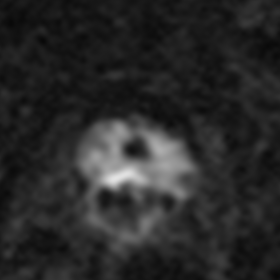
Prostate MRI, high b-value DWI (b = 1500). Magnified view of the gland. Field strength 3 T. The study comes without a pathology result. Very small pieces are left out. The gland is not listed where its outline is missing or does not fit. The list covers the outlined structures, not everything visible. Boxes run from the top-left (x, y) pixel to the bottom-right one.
The prostate is at box (65, 107) to (201, 203). No lesion is outlined on this slice.